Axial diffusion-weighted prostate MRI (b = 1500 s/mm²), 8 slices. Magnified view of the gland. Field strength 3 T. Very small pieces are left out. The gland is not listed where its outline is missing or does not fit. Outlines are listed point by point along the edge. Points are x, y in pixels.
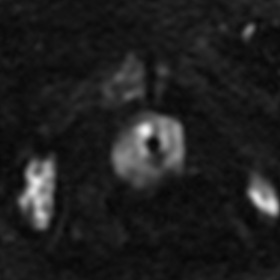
Picture 1. The prostate gland is at outline 137,105 171,111 188,127 191,152 185,173 168,186 128,186 111,179 102,167 99,148 105,130 126,109. Lesion 1 is in the anterior gland on both sides of the midline, at outline 140,117 146,118 154,126 161,127 161,137 136,138 130,135 129,124.
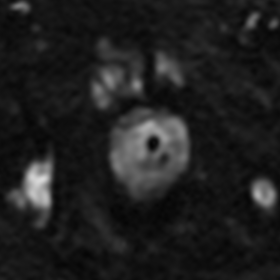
Picture 2. Position of the prostate gland: outline 126,102 161,102 182,109 191,118 197,130 197,155 191,173 176,191 167,195 134,192 111,170 108,136 117,106.
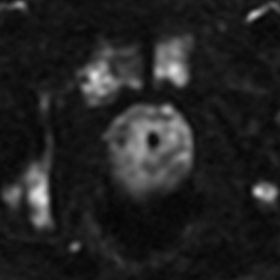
Picture 3. Lesion 2 (prostate region, across the midline): outline 128,113 143,118 146,145 154,154 167,139 171,115 186,114 197,124 197,161 185,188 155,203 132,200 114,188 108,148.
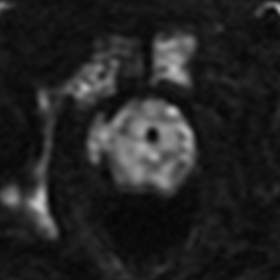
Picture 4. Prostate gland: outline 126,92 179,96 201,130 201,170 191,188 176,201 120,198 105,188 83,164 86,118 105,99. Lesion 2 (gland on both sides of the midline): outline 141,96 161,97 168,113 185,127 185,155 149,185 125,186 90,158 90,139 96,118 105,109.
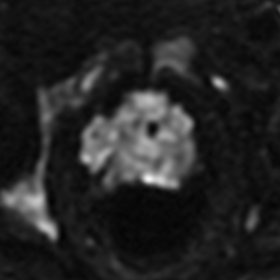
Picture 5. The prostate gland is at outline 142,80 188,97 207,130 207,164 188,196 142,193 125,202 108,202 75,170 71,151 84,121 96,106. Lesion 2 (gland on both sides of the midline): outline 147,93 170,97 194,118 191,164 185,176 174,180 105,188 103,168 84,170 87,133 102,112.
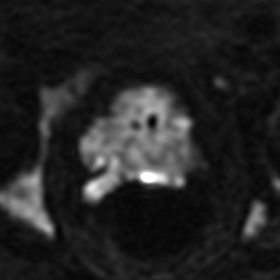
Picture 6. Lesion 2 lies in the prostate region, across the midline: outline 136,162 154,168 164,177 172,180 173,188 149,195 138,194 129,188 123,182 123,169.
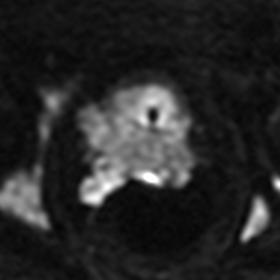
Picture 7. Lesion 2 is in the prostate region, across the midline, at outline 130,162 142,162 152,168 160,168 167,175 170,188 167,191 146,189 126,179 126,166.
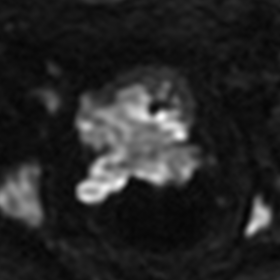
Picture 8. Lesion 2 (prostate region, mostly right of the midline, in 2 parts on this slice): outline 94,153 104,153 112,167 128,171 129,188 119,200 91,207 75,200 72,191 78,169; outline 160,156 167,159 173,169 173,191 167,195 152,195 132,173 132,166 155,165. Lesion 3 lies in the prostate region, across the midline: outline 135,90 152,91 155,111 174,108 182,112 188,121 188,140 151,138 135,120 124,114 120,108 120,97.
{"lesion 1": "anterior gland on both sides of the midline; picture 1; markedly hyperintense to the adjacent tissue", "lesion 2": "gland on both sides of the midline; pictures 3 to 8, largest on picture 5", "lesion 3": "prostate region, across the midline; picture 8"}